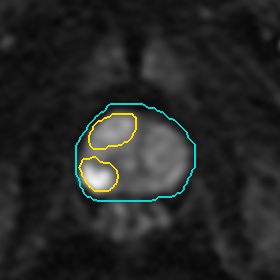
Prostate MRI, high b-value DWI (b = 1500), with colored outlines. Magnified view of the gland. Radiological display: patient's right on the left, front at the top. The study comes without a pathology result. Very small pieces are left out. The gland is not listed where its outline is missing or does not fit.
{"cyan": "prostate", "yellow": "a lesion in the right anterior gland and a lesion in the right posterior gland"}